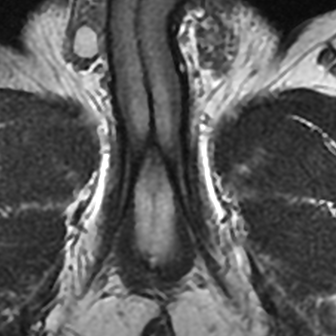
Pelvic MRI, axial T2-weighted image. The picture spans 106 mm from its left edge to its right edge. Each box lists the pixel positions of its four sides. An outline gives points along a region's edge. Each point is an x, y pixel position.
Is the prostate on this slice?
This slice does not pass through the prostate. The slice lies below the apex of the gland.